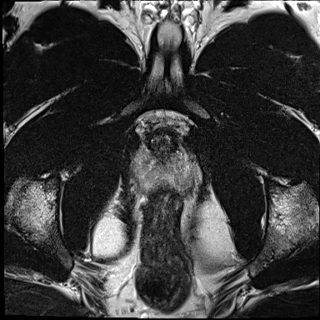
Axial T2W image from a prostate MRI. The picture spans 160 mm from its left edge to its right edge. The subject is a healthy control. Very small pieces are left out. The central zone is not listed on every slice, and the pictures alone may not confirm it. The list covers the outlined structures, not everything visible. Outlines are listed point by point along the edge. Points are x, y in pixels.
Peripheral zone (PZ): outline 142,144 154,154 157,163 170,163 177,147 183,146 196,171 193,188 183,193 174,193 171,189 159,189 148,195 145,193 132,164.